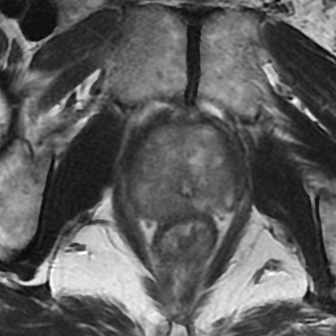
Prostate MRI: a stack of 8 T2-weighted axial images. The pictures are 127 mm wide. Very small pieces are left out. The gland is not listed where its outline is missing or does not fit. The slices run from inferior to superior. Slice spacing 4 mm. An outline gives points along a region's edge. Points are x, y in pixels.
Picture 1, apex. The prostate is at outline 184,120 218,125 236,142 246,182 243,205 176,222 137,216 119,197 128,140 150,126.
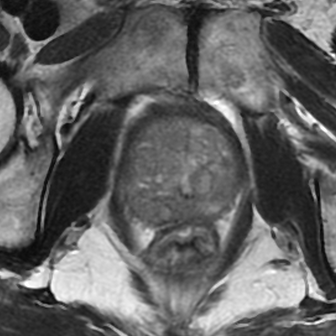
Picture 2, apex. The central gland is at outline 182,115 198,115 234,140 238,189 222,207 178,212 144,197 126,179 138,131 152,116. Lesion 1 is in the right posterior peripheral zone, at outline 123,181 135,186 152,203 178,218 173,223 148,223 143,221 126,204 122,187.
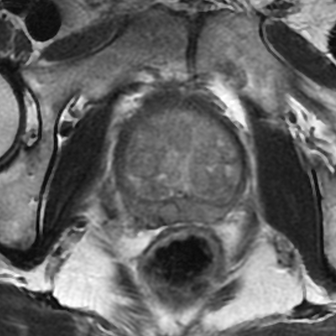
Picture 3, mid-gland. Central gland: outline 169,104 208,115 226,141 234,165 225,203 154,200 137,192 123,176 136,124. Lesion 1 (right posterior peripheral zone): outline 117,180 121,180 135,194 149,201 172,201 175,207 175,221 152,223 146,220 118,191.
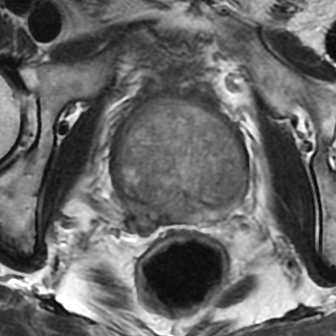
Picture 4, mid-gland. Central gland: outline 164,101 214,111 234,130 243,189 230,202 189,214 151,207 128,191 121,175 126,134 135,119. Lesion 1 (right posterior peripheral zone): outline 116,183 132,200 165,212 169,219 160,226 136,232 116,200.
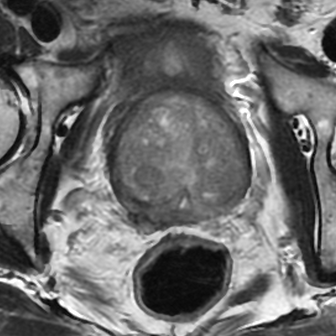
Picture 5, mid-gland. The central gland is at outline 166,92 206,102 231,126 241,189 228,204 196,195 145,200 119,177 117,157 128,119 149,97.
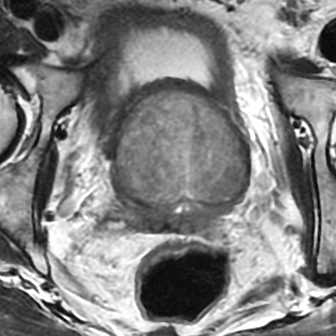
Picture 6, mid-gland. The central gland is at outline 170,84 194,85 217,98 251,139 252,181 234,205 202,209 180,200 151,207 116,190 111,147 125,112 138,96.
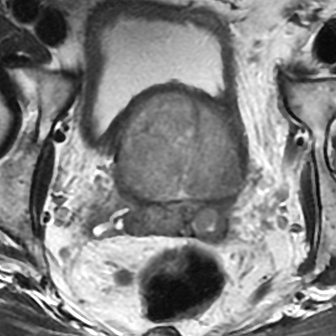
Picture 7, base. Position of the central gland: outline 159,87 193,90 224,115 246,159 241,193 217,200 146,201 120,183 116,147 122,121. Lesion 2 is in the prostate region, across the midline, at outline 135,204 214,205 230,220 230,238 222,247 206,248 125,236 118,220.
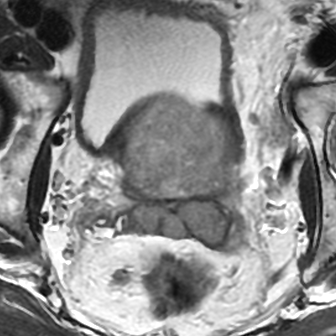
Picture 8, base. The central gland is at outline 166,97 214,116 229,131 236,176 223,196 162,205 127,191 121,174 126,132 144,104. Lesion 2 (prostate region, across the midline): outline 195,201 220,206 239,225 235,253 205,254 131,238 121,230 122,212 137,202 177,207.
- The gland measures 61 x 57 x 32 mm (transverse x anteroposterior x craniocaudal), with an outlined volume of about 69 mL.
- Lesion 1: right posterior peripheral zone, apex to mid-gland, outlined on pictures 2 to 4, about 1.8 mL; mildly hypointense to the adjacent tissue on picture 4.
- Lesion 2 is in the prostate region, across the midline, base, on pictures 7 to 8, largest on picture 8 (46 x 20 mm), about 5.0 mL.
- Outlined periprostatic fat: about 10 mL, or 0.1 times the gland's volume.